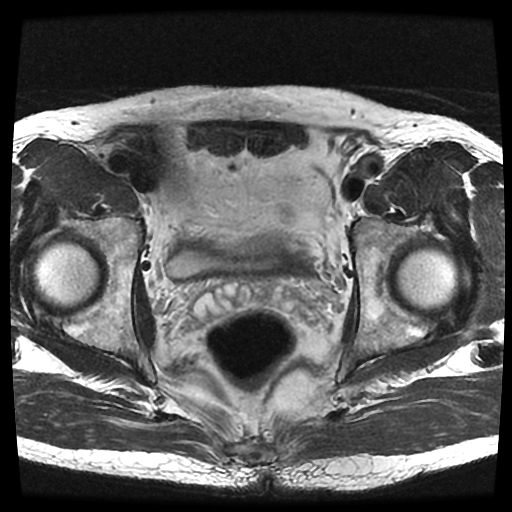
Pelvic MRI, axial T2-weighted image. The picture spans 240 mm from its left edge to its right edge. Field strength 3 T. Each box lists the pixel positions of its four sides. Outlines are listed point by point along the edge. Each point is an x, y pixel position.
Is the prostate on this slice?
No. The slice lies above the base of the gland.